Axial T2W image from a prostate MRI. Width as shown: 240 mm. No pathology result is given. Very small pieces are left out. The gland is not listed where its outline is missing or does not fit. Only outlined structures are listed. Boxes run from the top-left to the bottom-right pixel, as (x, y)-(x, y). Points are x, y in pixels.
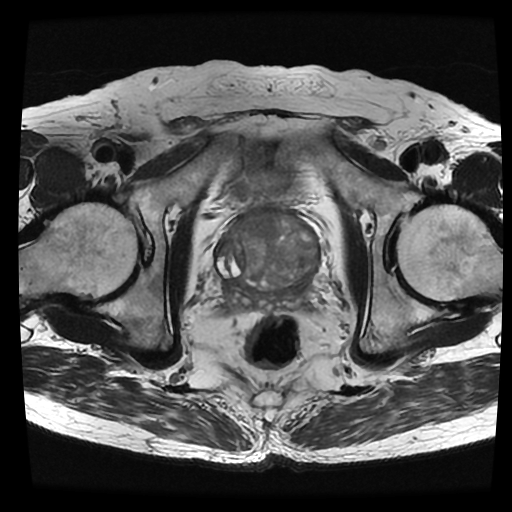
Position of the prostate: box (216, 206)-(323, 306). Position of the central gland: (276, 251). The lesion lies in the right anterior central gland, crossing the midline: (266, 228). It measures 19 x 12 mm. It is mildly hypointense to the adjacent prostate tissue.